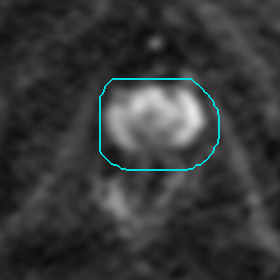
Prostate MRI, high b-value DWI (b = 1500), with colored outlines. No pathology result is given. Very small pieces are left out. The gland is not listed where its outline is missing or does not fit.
Outlines: Outlined in cyan: the prostate.